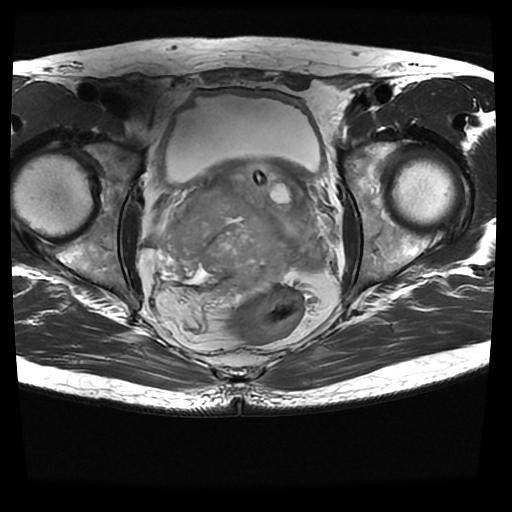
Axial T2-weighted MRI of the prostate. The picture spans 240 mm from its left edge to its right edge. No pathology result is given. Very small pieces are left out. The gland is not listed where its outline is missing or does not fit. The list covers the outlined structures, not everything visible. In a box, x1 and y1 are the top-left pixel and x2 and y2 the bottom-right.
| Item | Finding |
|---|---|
| Level | base |
| Prostate gland | box x1=168 y1=161 x2=334 y2=296 |
| Lesion | right side of the gland, crossing the midline; box x1=174 y1=181 x2=323 y2=293; 73 x 43 mm; about 55% of the gland's cross-section |
| Gland size | 78 x 63 mm (transverse x anteroposterior) |